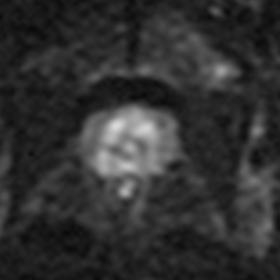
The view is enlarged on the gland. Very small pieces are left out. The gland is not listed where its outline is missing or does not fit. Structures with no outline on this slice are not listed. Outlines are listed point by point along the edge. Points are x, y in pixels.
{"study": "Axial diffusion-weighted MRI of the prostate (b = 1500 s/mm²)", "prostate": "outline 122,98 146,99 179,114 186,125 186,151 174,174 139,185 111,185 83,166 79,114 87,106", "lesion": "none outlined"}